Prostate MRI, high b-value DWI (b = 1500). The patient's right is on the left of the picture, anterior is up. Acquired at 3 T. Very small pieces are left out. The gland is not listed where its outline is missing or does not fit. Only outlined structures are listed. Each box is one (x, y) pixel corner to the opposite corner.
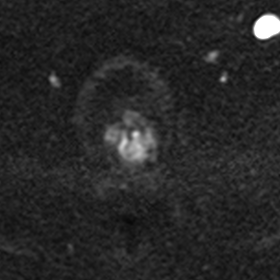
Findings: Prostate gland: box (76, 54) to (181, 187). The lesion lies in the prostate region, mostly left of the midline: box (117, 119) to (161, 165). It is markedly hyperintense to the adjacent prostate tissue.